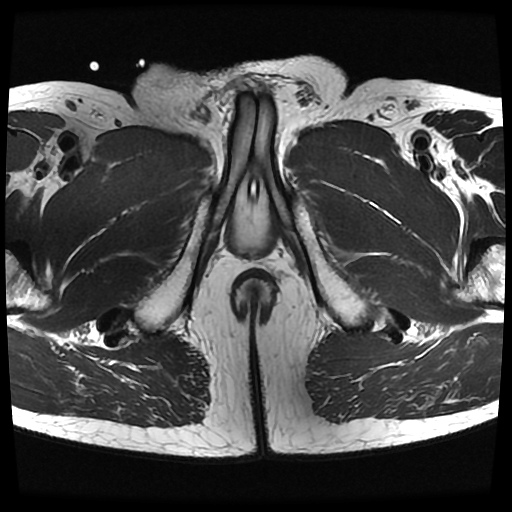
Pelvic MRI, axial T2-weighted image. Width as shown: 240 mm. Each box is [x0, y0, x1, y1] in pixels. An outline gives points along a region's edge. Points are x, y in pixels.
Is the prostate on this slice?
No. The slice is inferior to the prostate apex.